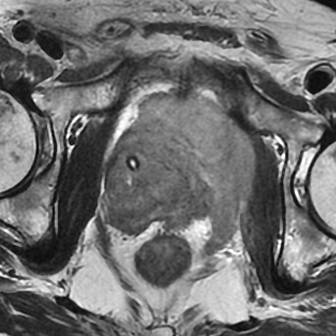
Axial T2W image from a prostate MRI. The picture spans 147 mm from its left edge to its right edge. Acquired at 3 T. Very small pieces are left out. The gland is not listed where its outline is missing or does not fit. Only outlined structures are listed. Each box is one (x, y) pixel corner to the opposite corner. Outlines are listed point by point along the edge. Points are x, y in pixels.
Position of the prostate: box (100, 84) to (258, 257). Periprostatic adipose tissue: (126, 111). It is outlined to the right of the prostate. The lesion lies in the left side of the gland, crossing the midline: outline 164,90 208,97 252,144 255,179 248,202 235,234 215,252 204,249 207,219 175,231 162,230 159,223 136,236 121,234 105,221 114,204 148,210 184,201 199,182 203,168 191,145 142,121 144,101. Size on this slice: 74 x 58 mm. It takes up about 55% of the gland's cross-section. The gland measures 69 mm transverse by 75 mm anteroposterior on this slice.